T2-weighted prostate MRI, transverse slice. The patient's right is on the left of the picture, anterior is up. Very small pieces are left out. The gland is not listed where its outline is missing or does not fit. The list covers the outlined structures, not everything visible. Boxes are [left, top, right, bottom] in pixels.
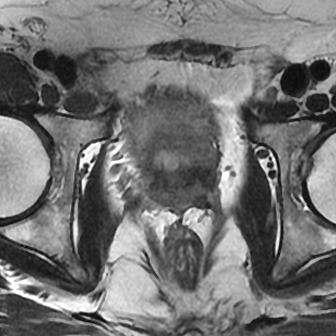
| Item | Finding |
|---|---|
| Lesion | prostate region, across the midline; box [150, 165, 221, 210] |